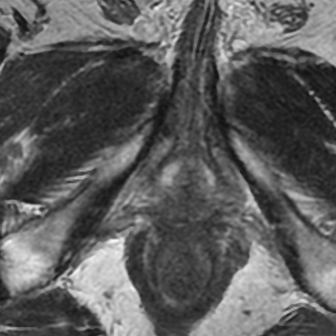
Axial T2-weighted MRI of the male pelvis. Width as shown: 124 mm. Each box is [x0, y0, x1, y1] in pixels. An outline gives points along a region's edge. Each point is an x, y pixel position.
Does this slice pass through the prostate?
No. The slice is inferior to the prostate apex.